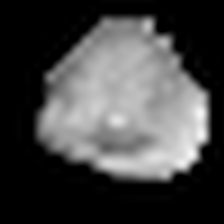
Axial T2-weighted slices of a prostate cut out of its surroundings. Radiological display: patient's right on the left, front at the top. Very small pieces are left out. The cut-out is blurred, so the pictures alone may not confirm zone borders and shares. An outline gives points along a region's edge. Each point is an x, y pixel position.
Picture 1. Peripheral zone: outline (194, 84) (208, 95) (208, 139) (196, 162) (167, 180) (114, 180) (47, 151) (37, 140) (37, 112) (51, 102) (86, 143) (167, 143) (175, 128) (189, 121).
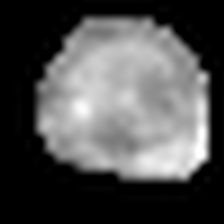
Picture 2. The peripheral zone is at outline (40, 84) (45, 103) (59, 117) (108, 144) (159, 143) (186, 126) (205, 103) (208, 157) (185, 180) (123, 180) (112, 172) (78, 171) (56, 160) (37, 131).
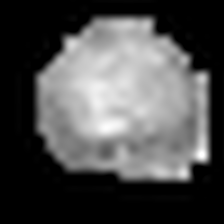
Picture 3. Position of the peripheral zone: outline (204, 72) (209, 156) (192, 167) (187, 179) (123, 180) (112, 172) (69, 171) (48, 152) (36, 131) (40, 75) (64, 121) (86, 143) (104, 152) (146, 152) (158, 145) (177, 143) (200, 112) (200, 91) (193, 75).
The central gland accounts for about 70% of the outlined gland volume.